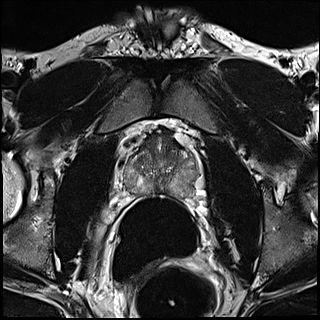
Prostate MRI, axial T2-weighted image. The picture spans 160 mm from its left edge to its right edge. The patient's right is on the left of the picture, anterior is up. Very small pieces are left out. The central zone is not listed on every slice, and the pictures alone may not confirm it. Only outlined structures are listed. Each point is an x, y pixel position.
Peripheral zone (PZ): right part (135, 180); left part (180, 185). Position of the transition zone (TZ): (166, 167). Central zone: (161, 187). On this slice the prostate is 36 mm wide and 23 mm front to back. The peripheral zone has higher T2 signal than the transition zone.